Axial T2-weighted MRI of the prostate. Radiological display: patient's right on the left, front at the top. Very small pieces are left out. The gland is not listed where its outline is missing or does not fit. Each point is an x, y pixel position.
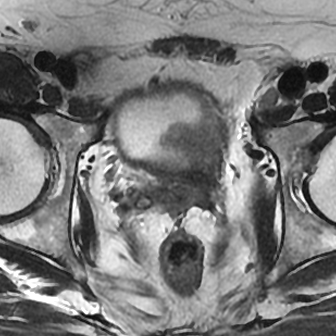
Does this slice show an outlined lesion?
Yes, one.
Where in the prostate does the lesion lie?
In the prostate region, across the midline.
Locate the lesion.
(179, 193).